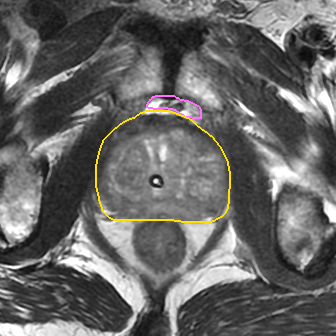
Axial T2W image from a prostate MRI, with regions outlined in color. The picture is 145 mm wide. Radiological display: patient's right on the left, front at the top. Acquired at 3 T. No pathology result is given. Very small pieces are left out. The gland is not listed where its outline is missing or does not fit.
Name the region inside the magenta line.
The periprostatic fat.
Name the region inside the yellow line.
The prostate gland.
The gland measures 57 mm transverse by 47 mm anteroposterior on this slice.